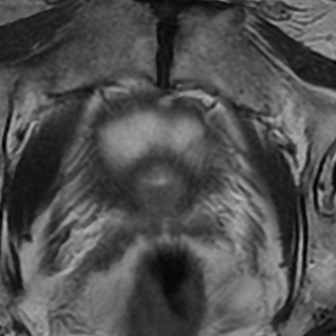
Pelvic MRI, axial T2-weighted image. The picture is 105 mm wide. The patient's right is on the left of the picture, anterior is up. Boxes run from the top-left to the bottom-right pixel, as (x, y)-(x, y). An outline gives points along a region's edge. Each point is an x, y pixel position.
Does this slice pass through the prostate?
Yes.
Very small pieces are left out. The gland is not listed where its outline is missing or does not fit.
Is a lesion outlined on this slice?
No.
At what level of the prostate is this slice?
Base.
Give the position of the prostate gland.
Box (126, 153)-(195, 217).